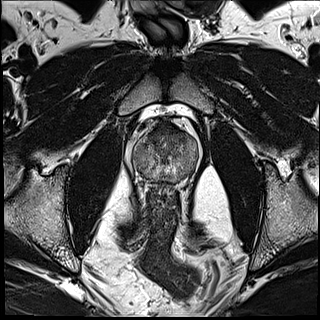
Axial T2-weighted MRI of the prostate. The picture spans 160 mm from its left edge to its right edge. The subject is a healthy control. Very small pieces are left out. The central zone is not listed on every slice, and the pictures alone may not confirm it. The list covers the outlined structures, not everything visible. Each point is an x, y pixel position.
{"peripheral zone": "right (146, 161); left (184, 163)", "transition zone (TZ)": "(168, 148)", "central zone": "(166, 176)", "anterior fibromuscular stroma (AFMS)": "(160, 131)", "peripheral zone signal": "hyperintense to the transition zone"}